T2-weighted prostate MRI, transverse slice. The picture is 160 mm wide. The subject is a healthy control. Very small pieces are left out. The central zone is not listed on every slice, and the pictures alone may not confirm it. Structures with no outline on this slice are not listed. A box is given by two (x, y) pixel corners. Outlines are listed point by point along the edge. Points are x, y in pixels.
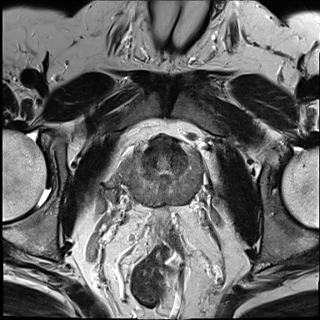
Peripheral zone: outline (181, 143) (194, 148) (202, 163) (201, 184) (193, 201) (188, 205) (163, 203) (158, 206) (138, 201) (131, 178) (133, 159) (137, 153) (143, 151) (142, 167) (146, 178) (160, 187) (176, 187) (188, 172) (188, 155). The transition zone (TZ) is at box (145, 146)-(188, 178). The central zone is at box (153, 172)-(180, 187). On this slice the prostate is 35 mm wide and 31 mm front to back. About 30% of the gland's area here is transition zone. The peripheral zone has higher T2 signal than the transition zone.